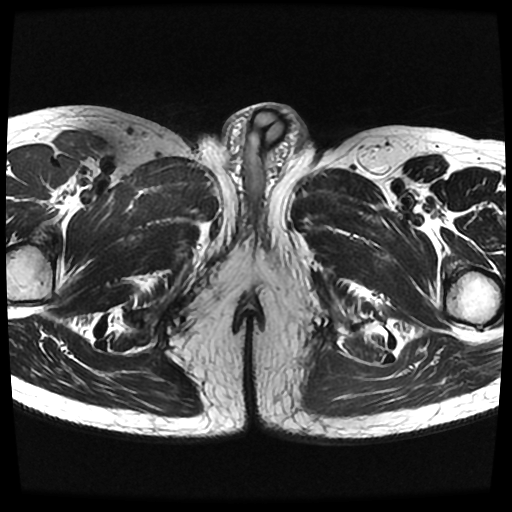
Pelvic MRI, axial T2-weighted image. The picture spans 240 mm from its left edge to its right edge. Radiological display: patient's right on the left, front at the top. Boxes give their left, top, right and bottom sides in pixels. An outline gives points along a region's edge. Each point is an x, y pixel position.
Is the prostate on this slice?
No. The slice is inferior to the prostate apex.